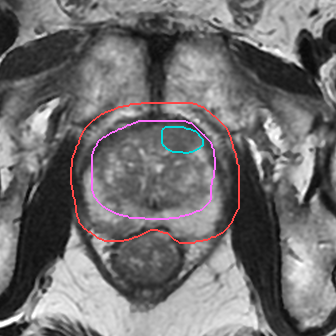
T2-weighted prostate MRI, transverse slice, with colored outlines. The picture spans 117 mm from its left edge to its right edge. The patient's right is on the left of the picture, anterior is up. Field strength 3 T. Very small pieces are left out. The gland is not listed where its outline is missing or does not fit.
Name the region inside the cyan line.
A lesion in the left anterior central gland.
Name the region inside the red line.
The prostate.
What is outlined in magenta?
The central gland.
The central gland makes up about 55% of the gland's cross-section.